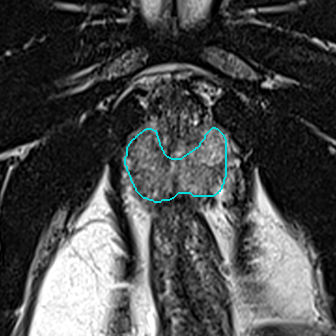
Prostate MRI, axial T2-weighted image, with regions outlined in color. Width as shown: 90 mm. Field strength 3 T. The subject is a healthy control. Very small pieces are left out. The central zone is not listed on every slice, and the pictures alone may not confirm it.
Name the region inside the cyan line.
The peripheral zone (PZ).